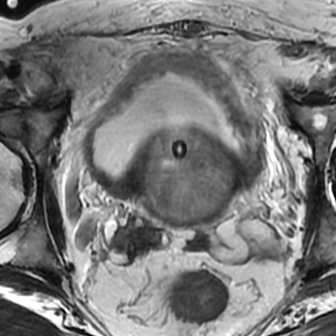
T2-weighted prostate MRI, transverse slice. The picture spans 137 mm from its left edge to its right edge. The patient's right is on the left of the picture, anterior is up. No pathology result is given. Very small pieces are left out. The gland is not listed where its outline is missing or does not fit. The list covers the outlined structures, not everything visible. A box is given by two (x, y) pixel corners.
{"level": "base", "prostate gland": "box (111, 129)-(242, 261)", "central gland": "box (145, 133)-(235, 219)", "lesion": "right posterior gland; box (111, 219)-(166, 261); 23 x 16 mm", "gland size": "53 x 54 mm (transverse x anteroposterior)", "central gland share": "about 65% of the gland's area"}